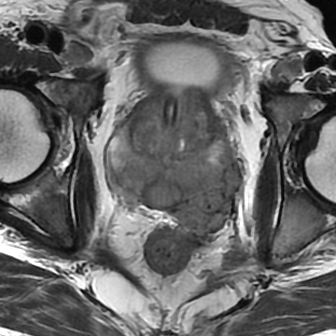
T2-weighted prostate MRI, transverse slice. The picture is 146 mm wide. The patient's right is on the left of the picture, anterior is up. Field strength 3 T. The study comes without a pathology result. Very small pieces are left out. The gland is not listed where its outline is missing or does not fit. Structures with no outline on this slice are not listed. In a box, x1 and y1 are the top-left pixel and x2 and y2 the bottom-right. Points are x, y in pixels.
Findings: The slice passes through the prostate at the mid-gland. Position of the prostate gland: box x1=101 y1=90 x2=246 y2=240. Position of the central gland: (173, 126). The periprostatic adipose tissue appears in 2 pieces: (123, 88); (243, 106). It lies on both sides of the gland. The lesion (gland on both sides of the midline): box x1=110 y1=125 x2=241 y2=232. Size on this slice: 60 x 43 mm. It takes up about 55% of the gland's cross-section. On this slice the prostate is 63 mm wide and 65 mm front to back.